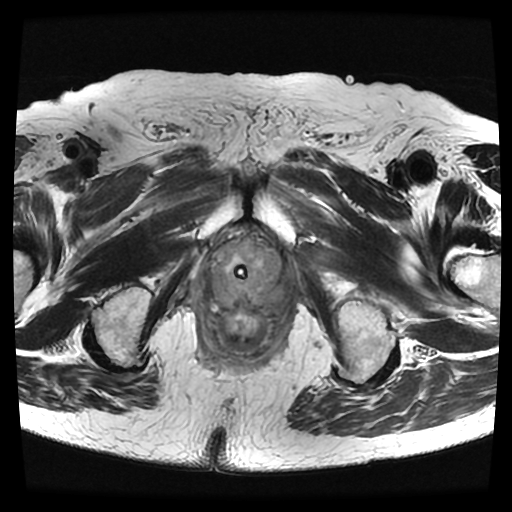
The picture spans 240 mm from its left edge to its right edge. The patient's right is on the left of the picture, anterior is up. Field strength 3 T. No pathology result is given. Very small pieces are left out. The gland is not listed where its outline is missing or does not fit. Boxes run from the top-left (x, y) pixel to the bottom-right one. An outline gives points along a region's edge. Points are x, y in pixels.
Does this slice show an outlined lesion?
Yes, two separate areas.
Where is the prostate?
Box (200, 220) to (303, 322).
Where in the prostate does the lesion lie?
In the left side of the gland, crossing the midline, in 2 parts on this slice.
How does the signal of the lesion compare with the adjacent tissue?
Mildly hypointense.
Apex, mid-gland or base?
Apex.
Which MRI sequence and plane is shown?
T2-weighted prostate MRI, transverse slice.
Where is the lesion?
Box (236, 234) to (259, 262); outline 287,255 291,255 296,270 290,304 279,318 264,318 260,313 263,297 279,279.